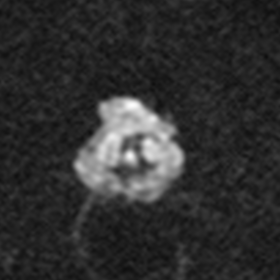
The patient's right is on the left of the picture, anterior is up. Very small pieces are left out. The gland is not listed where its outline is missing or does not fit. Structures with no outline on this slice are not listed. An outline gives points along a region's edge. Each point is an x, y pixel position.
{"study": "Axial diffusion-weighted MRI of the prostate (b = 1500 s/mm²)", "prostate gland": "outline 113,91 146,94 182,125 183,139 191,153 191,186 160,209 115,209 96,204 70,181 70,161 92,122 95,100", "lesion": "gland on both sides of the midline; outline 123,105 140,105 160,119 177,142 171,162 150,165 144,161 146,135 135,138 116,165 100,161 100,134 106,119; about 30% of the gland's cross-section; hyperintense to the adjacent tissue"}